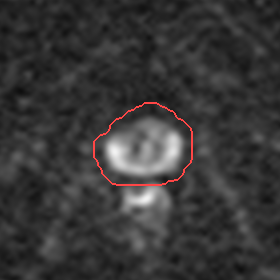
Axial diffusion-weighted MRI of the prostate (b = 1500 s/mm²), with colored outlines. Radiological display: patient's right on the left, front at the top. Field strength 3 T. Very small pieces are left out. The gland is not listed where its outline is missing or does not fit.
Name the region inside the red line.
The prostate.